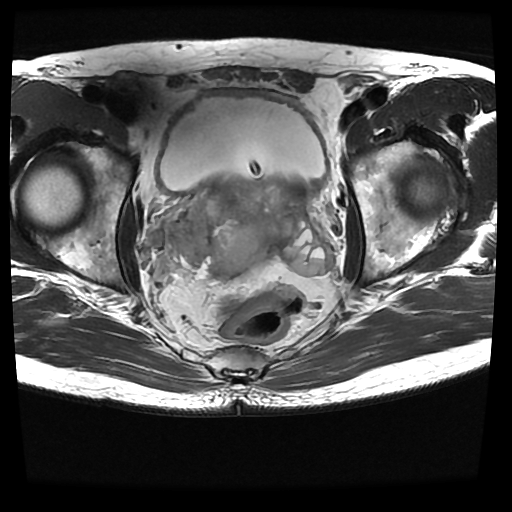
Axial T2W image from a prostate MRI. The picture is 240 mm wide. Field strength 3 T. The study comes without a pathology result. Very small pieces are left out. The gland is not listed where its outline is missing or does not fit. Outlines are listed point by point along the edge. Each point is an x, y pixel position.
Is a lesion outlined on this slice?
Yes, one.
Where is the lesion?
Outline 225,178 285,190 286,207 295,214 294,232 263,262 230,278 200,280 145,246 152,229 166,225 191,194.
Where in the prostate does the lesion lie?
In the prostate region, across the midline.